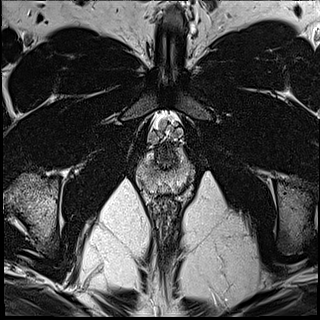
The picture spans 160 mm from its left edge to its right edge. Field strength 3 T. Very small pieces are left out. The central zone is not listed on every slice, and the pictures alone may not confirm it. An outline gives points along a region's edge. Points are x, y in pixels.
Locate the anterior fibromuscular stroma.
Outline 163,146 173,146 174,149 167,149 164,151 157,150.
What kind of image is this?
Axial T2-weighted MRI of the prostate.
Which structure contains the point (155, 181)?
The peripheral zone.